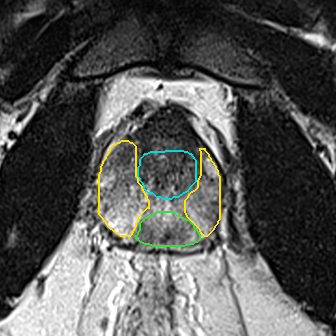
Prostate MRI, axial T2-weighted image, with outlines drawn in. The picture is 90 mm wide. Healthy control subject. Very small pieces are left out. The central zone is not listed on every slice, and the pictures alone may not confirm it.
Outlines: Outlined in green: the central zone. The yellow line outlines the peripheral zone. Outlined in cyan: the transition zone.
On this slice the prostate is 33 mm wide and 28 mm front to back. The peripheral zone is hyperintense to the transition zone.